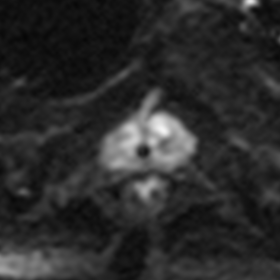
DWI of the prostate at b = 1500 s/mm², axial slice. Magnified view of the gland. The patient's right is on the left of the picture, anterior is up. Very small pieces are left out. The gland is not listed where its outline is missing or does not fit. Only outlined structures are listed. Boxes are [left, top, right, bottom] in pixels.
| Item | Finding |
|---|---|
| Prostate | box [97, 105, 205, 175] |
| Lesion | left side of the gland, crossing the midline; box [138, 115, 186, 156]; hyperintense to the adjacent tissue |